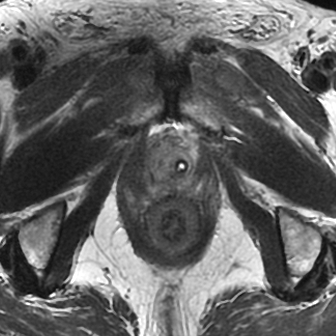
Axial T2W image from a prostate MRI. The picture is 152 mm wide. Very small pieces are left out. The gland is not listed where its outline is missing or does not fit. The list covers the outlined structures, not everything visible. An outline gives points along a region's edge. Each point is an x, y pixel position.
This slice is at the apex. Position of the prostate: outline 170,131 191,134 202,152 197,176 177,188 156,183 145,166 147,141. The periprostatic fat is at outline 163,121 189,121 196,125 196,134 182,128 175,128 147,136 149,126. It lies anterior to the gland. Anterior midline fat thickness: 4 mm. The lesion (gland on both sides of the midline): outline 173,135 189,138 197,150 198,160 196,169 191,172 185,162 180,162 175,169 179,175 186,173 186,179 177,184 169,184 158,180 152,174 148,157 150,146 155,140. Size on this slice: 23 x 22 mm. It occupies about 70% of the gland on this slice.